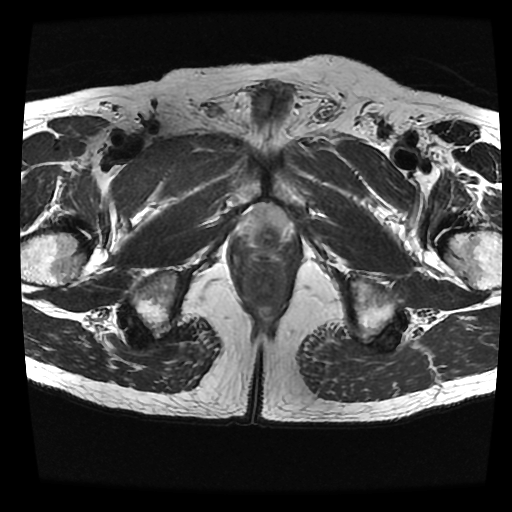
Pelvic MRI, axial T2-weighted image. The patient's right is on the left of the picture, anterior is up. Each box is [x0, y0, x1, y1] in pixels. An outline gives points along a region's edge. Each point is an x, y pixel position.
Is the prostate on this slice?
Yes.
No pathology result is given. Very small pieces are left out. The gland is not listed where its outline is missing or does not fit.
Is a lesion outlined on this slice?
Yes, one.
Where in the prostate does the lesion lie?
In the left anterior gland, crossing the midline.
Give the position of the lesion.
Outline 272,203 287,212 291,218 288,231 274,229 261,220 261,209.
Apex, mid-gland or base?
Apex.
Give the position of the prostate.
Outline 269,199 282,202 296,225 292,245 277,253 252,248 239,236 242,214.